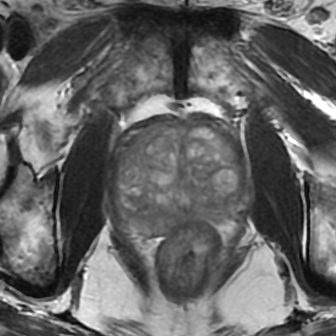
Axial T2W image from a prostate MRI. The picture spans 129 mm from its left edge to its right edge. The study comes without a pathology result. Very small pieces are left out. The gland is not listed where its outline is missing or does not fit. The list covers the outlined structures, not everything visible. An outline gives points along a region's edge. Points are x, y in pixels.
- The prostate gland is at outline 194,118 219,121 243,139 252,167 247,210 216,231 194,221 165,241 131,235 114,218 107,195 118,143 139,121.
- The periprostatic fat is at outline 153,93 167,93 176,97 208,96 226,107 233,117 234,125 200,112 195,112 189,117 153,116 131,124 114,141 112,151 107,151 106,136 113,119. It is outlined anterior to the prostate, on both sides of the midline, more on the right. In the midline the fat in front of the gland is 8 mm thick.
- The lesion lies in the right posterior gland: outline 143,203 170,204 183,222 159,237 127,231 123,217. Size on this slice: 22 x 12 mm.
- The gland measures 55 mm transverse by 47 mm anteroposterior on this slice.